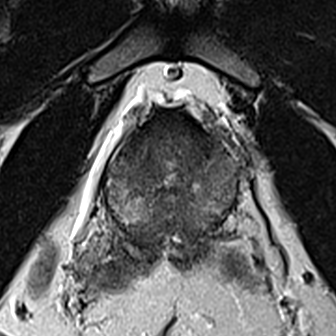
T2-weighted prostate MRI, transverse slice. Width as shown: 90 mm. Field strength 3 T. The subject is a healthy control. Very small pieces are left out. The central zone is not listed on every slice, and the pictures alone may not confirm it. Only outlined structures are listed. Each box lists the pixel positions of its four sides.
{"peripheral zone": "right box left=112, top=156, right=149, bottom=225; left box left=199, top=151, right=235, bottom=218", "transition zone": "box left=134, top=136, right=205, bottom=194", "central zone": "box left=145, top=196, right=207, bottom=231", "anterior fibromuscular stroma (AFMS)": "box left=138, top=125, right=198, bottom=134", "gland size": "33 x 28 mm (transverse x anteroposterior)", "transition zone share": "about 40% of the gland's area", "peripheral zone signal": "hyperintense to the transition zone"}